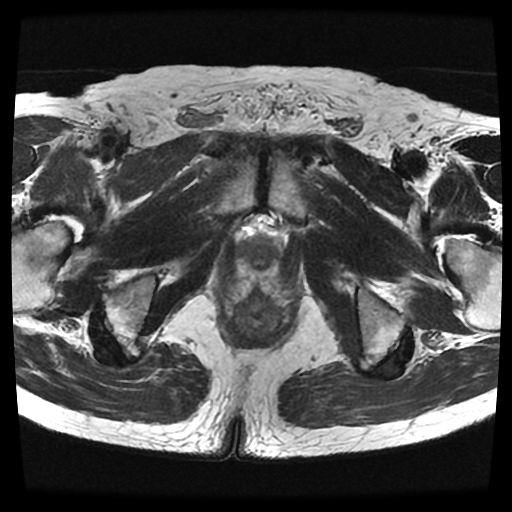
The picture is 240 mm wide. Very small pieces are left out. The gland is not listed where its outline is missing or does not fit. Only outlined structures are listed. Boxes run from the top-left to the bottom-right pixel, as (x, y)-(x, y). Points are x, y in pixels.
Findings: Axial T2-weighted MRI of the prostate. This slice is at the apex. Prostate: box (232, 231)-(285, 279). Position of the periprostatic fat: (260, 220). It lies anterior to the gland. In the midline the fat in front of the gland is 10 mm thick. The lesion lies in the right anterior gland, crossing the midline: box (235, 235)-(275, 260). It measures 20 x 11 mm. It takes up about 30% of the gland's cross-section.